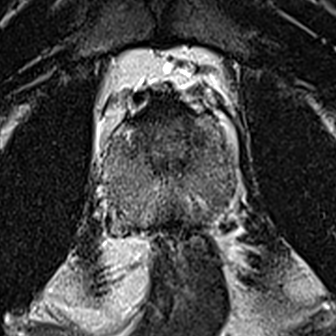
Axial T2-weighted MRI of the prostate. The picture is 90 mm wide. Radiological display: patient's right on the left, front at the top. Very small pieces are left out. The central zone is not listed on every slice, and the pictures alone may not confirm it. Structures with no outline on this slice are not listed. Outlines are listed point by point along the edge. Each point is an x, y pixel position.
Findings: The peripheral zone lies on both sides: on the right at outline 124,121 138,122 137,144 171,188 146,228 124,212 100,172; on the left at outline 201,115 217,121 224,132 234,180 228,208 211,223 200,221 194,202 182,188 185,175 206,158 208,144. Transition zone (TZ): outline 173,114 203,127 205,159 180,178 163,178 138,147 138,134. The anterior fibromuscular stroma is at outline 152,102 183,102 197,118 184,119 176,114 152,121 138,120 137,115. On this slice the prostate is 35 mm wide and 33 mm front to back. The peripheral zone is hyperintense to the transition zone.